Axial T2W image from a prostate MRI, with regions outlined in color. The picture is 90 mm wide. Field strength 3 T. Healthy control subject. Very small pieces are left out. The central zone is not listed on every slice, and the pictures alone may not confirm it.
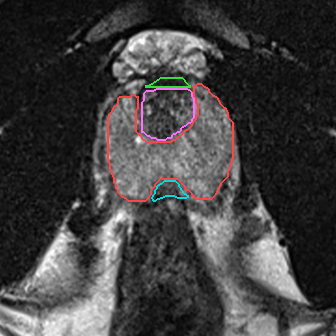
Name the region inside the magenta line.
The transition zone (TZ).
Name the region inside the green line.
The anterior fibromuscular stroma (AFMS).
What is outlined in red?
The peripheral zone (PZ).